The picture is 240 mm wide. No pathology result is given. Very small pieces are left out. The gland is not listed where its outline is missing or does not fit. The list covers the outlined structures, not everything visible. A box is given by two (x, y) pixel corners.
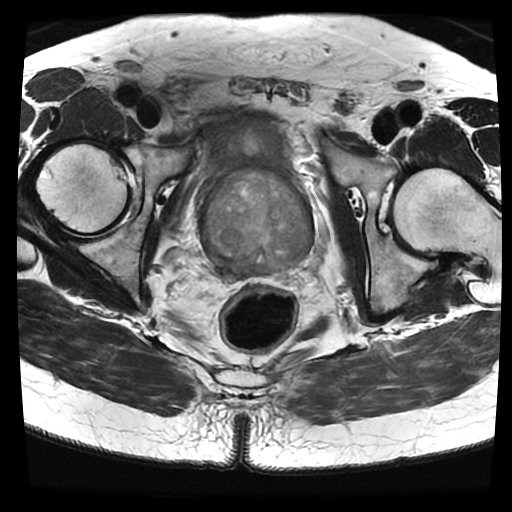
Axial T2W image from a prostate MRI. Level: mid-gland. The prostate gland is at box (198, 167)-(317, 279). Position of the central gland: box (207, 170)-(305, 259). No lesion is outlined on this slice. The gland measures 56 mm transverse by 52 mm anteroposterior on this slice. The central gland makes up about 65% of the gland's cross-section.